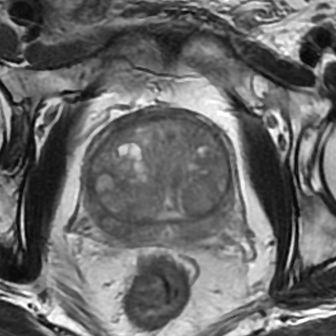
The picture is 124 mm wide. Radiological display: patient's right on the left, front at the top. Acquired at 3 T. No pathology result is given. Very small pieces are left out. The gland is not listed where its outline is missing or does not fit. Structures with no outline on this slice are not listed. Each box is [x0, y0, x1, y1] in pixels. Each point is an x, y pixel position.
{"study": "T2-weighted prostate MRI, transverse slice", "level": "mid-gland", "prostate gland": "box [79, 104, 238, 249]", "central gland": "(152, 169)", "periprostatic fat": "(183, 89); anterior to and on both sides of the gland", "lesion": "left posterior central gland; (202, 191); 16 x 13 mm", "gland size": "59 x 53 mm (transverse x anteroposterior)", "central gland share": "about 65% of the gland's area"}